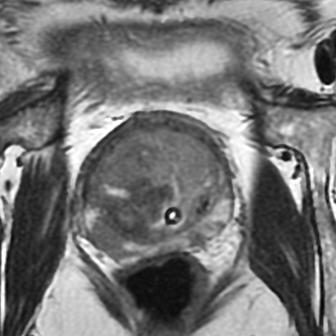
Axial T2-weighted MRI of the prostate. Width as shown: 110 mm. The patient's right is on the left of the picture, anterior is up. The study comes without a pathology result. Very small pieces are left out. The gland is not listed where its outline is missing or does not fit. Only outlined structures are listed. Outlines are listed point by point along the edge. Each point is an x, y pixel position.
This slice is at the mid-gland. Position of the prostate gland: outline 151,117 191,118 229,152 233,193 226,220 212,237 171,252 114,256 91,242 81,225 75,190 82,163 104,137. Central gland, in 2 parts: outline 121,137 135,143 138,164 148,186 157,192 171,192 162,221 153,227 124,226 91,197 94,161; outline 143,155 161,177 165,186 156,186 148,178 145,171. Position of the periprostatic adipose tissue: outline 229,94 245,95 257,121 260,180 249,214 239,166 227,139 211,123 182,110 158,110 126,117 84,154 71,191 66,127 79,100 127,95 216,98. It is outlined anterior to and on both sides of the prostate. The lesion is in the left anterior gland, at outline 156,128 183,128 209,140 224,158 219,184 188,193 153,184 135,134. Size on this slice: 32 x 21 mm. On this slice the prostate is 52 mm wide and 45 mm front to back. About 25% of the gland's area here is central gland.